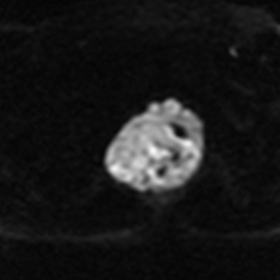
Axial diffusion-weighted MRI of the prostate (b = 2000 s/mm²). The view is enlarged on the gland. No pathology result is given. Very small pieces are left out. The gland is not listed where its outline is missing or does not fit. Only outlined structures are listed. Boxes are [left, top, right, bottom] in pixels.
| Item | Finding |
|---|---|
| Prostate | box [90, 92, 216, 206] |
| Lesion | gland on both sides of the midline; box [97, 101, 205, 199]; about 65% of the gland's cross-section |